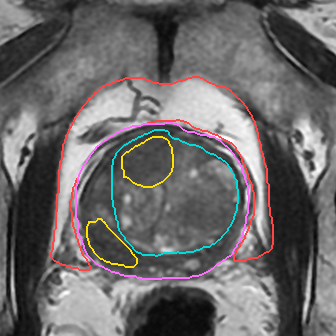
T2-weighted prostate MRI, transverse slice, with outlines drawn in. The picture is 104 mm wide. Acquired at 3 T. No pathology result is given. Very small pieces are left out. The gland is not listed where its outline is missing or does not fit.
Outlines: The cyan line outlines the central gland. The red line outlines the periprostatic fat. The magenta line outlines the prostate. Yellow: a lesion in the right anterior central gland, crossing the midline and a lesion in the right posterior peripheral zone.
Level: mid-gland. On this slice the prostate is 53 mm wide and 48 mm front to back. About 60% of the gland's area here is central gland.